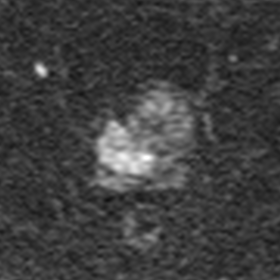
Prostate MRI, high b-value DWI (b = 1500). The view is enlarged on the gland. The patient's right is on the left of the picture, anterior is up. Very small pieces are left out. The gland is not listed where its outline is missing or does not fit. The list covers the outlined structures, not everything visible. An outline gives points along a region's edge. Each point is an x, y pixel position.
Findings: Position of the prostate: outline 144,74 171,75 202,90 206,97 212,136 200,154 200,181 173,199 105,199 88,188 91,126 124,114 137,98 138,78. The lesion is in the right posterior gland, at outline 114,121 127,121 134,128 135,138 143,146 155,146 162,153 162,170 158,174 130,180 105,180 101,177 97,169 97,133. It occupies about 25% of the gland on this slice. It is markedly hyperintense to the adjacent prostate tissue.